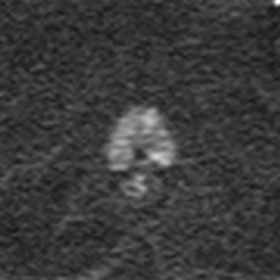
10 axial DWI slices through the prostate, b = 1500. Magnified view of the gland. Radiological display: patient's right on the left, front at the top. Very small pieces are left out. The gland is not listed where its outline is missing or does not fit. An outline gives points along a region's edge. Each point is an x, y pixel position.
Picture 1. The prostate is at outline 134,99 159,100 181,131 184,167 177,174 104,176 100,162 104,131 113,112.
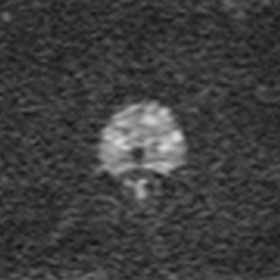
Picture 2. The prostate is at outline 139,93 161,93 177,102 194,140 196,170 171,183 137,177 124,186 107,186 92,180 88,166 94,159 97,120 110,106.
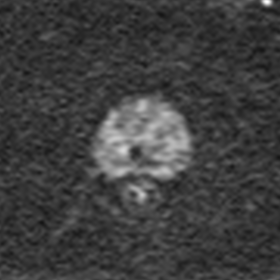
Picture 3. Position of the prostate: outline 138,84 168,84 193,118 197,171 187,186 157,189 141,180 101,186 92,174 85,173 85,137 94,116 126,87.
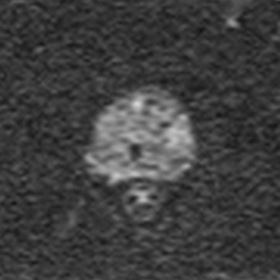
Picture 4. Prostate: outline 145,81 177,81 199,112 203,169 190,186 130,186 106,196 82,176 79,144 88,137 88,122 107,93.
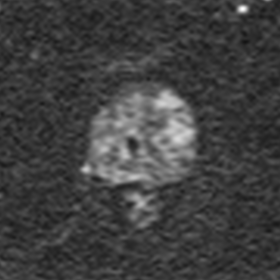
Picture 5. The prostate is at outline 152,74 184,81 203,98 206,163 199,180 147,196 110,193 74,180 72,165 84,151 88,110 94,101 108,96 120,78. Lesion 1 lies in the left side of the gland: outline 157,84 174,84 193,97 193,108 183,114 197,124 197,146 194,151 167,152 157,139 156,133 165,123 166,117 163,112 153,112 147,107 147,94.
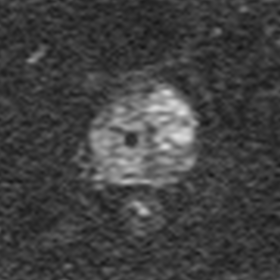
Picture 6. Position of the prostate: outline 131,71 163,71 193,84 209,103 206,157 187,189 119,196 98,189 91,179 82,148 82,119 100,94. Lesion 1 (left side of the gland): outline 157,84 183,90 203,110 203,138 194,151 167,152 138,123 138,97.
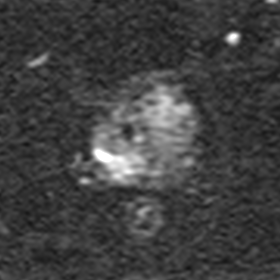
Picture 7. The prostate is at outline 148,62 187,72 203,94 209,119 203,169 175,196 107,193 85,170 82,137 104,84. Lesion 2 is in the right posterior gland, at outline 92,139 121,149 131,159 131,176 105,177 90,168 88,144.
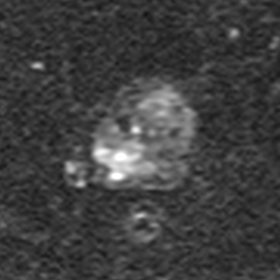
Picture 8. The prostate is at outline 131,71 171,72 196,93 206,113 206,129 194,148 193,180 167,202 103,196 97,191 97,173 79,161 79,143 88,134 94,110. Lesion 2 is in the right posterior gland, at outline 95,137 131,137 143,143 147,172 127,186 108,186 106,176 85,154.
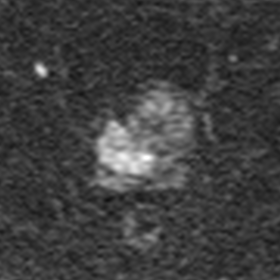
Picture 9. The prostate is at outline 144,74 171,75 202,90 206,97 212,136 200,154 200,181 173,199 105,199 88,188 91,126 124,114 137,98 138,78. Lesion 2 lies in the right posterior gland: outline 114,121 127,121 134,128 135,138 143,146 155,146 162,153 162,170 158,174 130,180 105,180 101,177 97,169 97,133.
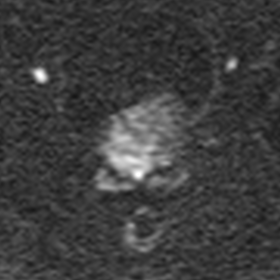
Picture 10. Prostate: outline 151,87 183,87 193,94 200,141 175,173 156,177 146,186 117,186 94,166 94,138 103,126 104,106 114,96 142,93.
{"lesion 1": "left side of the gland; pictures 5 to 6, largest on picture 6; hyperintense to the adjacent tissue on picture 6", "lesion 2": "right posterior gland; pictures 7 to 9, largest on picture 9; markedly hyperintense to the adjacent tissue on picture 9"}